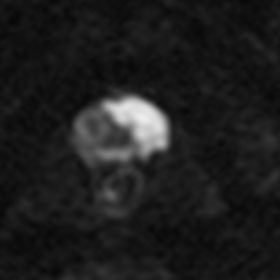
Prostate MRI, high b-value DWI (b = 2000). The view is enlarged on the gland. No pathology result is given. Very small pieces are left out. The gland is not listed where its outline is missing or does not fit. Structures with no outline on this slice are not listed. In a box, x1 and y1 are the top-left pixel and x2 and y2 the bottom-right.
- The prostate is at box x1=64 y1=88 x2=186 y2=173.
- The lesion lies in the left side of the gland, crossing the midline: box x1=98 y1=99 x2=171 y2=158. It takes up about 35% of the gland's cross-section. Relative to the tissue around it, it is markedly hyperintense.